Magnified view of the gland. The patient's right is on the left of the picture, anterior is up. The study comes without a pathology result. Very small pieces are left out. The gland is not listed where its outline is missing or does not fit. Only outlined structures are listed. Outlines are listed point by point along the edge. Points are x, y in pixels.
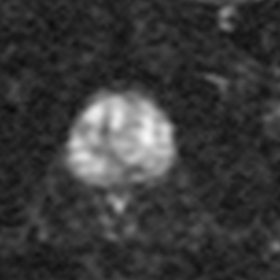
Axial diffusion-weighted MRI of the prostate (b = 2000 s/mm²). Position of the prostate gland: outline 102,82 140,86 170,105 183,129 183,149 162,183 128,195 104,195 64,174 68,117 80,95. No lesion is outlined on this slice.